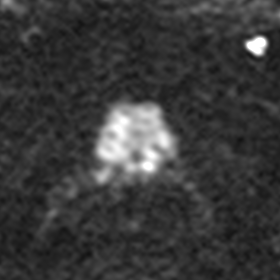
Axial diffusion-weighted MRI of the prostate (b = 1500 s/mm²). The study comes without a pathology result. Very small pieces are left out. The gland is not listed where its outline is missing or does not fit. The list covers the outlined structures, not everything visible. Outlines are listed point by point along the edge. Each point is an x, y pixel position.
{"prostate gland": "outline 124,96 157,97 169,103 180,120 180,159 159,176 121,179 97,161 97,131 114,100", "lesion": "none outlined"}